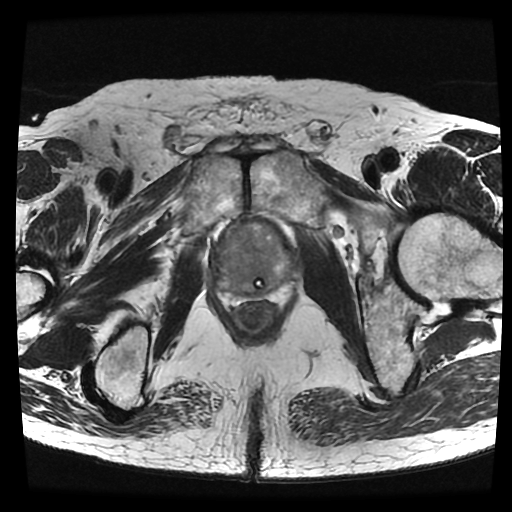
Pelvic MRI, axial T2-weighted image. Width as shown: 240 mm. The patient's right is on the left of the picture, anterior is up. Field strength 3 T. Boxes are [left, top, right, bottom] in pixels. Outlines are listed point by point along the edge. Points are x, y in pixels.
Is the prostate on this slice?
Yes.
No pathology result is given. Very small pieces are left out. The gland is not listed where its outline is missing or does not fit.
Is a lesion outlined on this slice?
No.
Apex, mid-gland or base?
Apex.
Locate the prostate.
Outline 235,218 268,220 290,245 292,277 272,296 240,300 215,282 213,247 224,227.
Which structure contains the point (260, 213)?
The periprostatic adipose tissue.